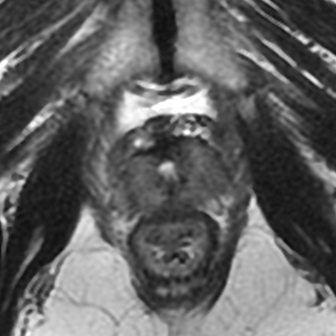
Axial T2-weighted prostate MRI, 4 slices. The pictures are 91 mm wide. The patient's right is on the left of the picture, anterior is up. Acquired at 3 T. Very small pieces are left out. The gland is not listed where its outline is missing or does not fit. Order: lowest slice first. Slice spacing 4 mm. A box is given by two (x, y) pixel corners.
Picture 1, mid-gland. The prostate gland is at box (101, 113)-(241, 225).
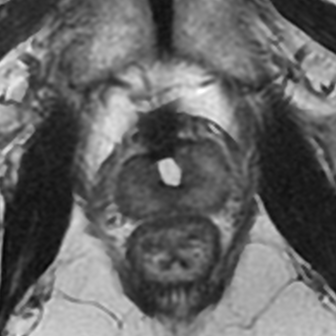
Picture 2, mid-gland. The prostate gland is at box (93, 108)-(249, 228).
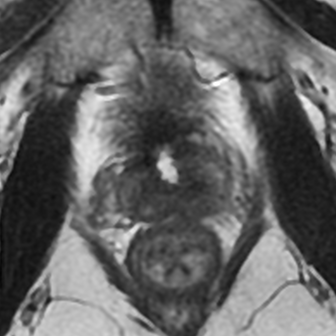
Picture 3, mid-gland. The prostate gland is at box (108, 106)-(253, 230). The lesion is in the left posterior central gland, at box (175, 163)-(208, 204).
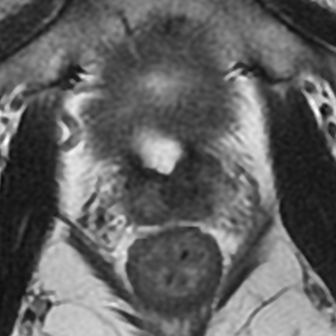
Picture 4, base. The prostate gland is at box (117, 140)-(241, 234). The lesion lies in the central gland on both sides of the midline: box (156, 153)-(205, 209).
Largest cross-section: about 43 x 33 mm (transverse x anteroposterior). The lesion is in the left central gland, crossing the midline, mid-gland to base, on pictures 3 to 4, largest on picture 4 (19 x 11 mm), about 0.9 mL; hypointense to the adjacent tissue on picture 4. Outlined periprostatic adipose tissue: about 11 mL, or 0.7 times the gland's volume.